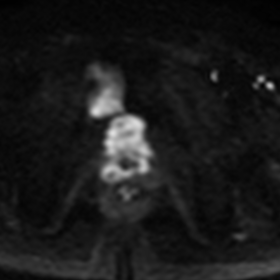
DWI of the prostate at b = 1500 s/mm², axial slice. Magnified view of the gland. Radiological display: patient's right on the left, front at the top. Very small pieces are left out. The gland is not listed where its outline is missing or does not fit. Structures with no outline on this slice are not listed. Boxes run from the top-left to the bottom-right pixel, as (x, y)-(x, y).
{"prostate gland": "box (96, 108)-(160, 187)", "lesion": "gland on both sides of the midline; box (106, 116)-(156, 161); about 45% of the gland's cross-section; hyperintense to the adjacent tissue"}